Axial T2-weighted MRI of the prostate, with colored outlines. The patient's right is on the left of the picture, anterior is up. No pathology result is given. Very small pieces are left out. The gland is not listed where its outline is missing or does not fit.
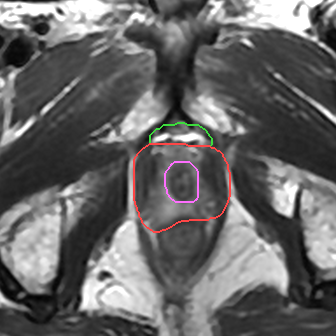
Outlines: Outlined in magenta: the central gland. Outlined in green: the periprostatic fat. Red: the prostate gland.
About 20% of the gland's area here is central gland.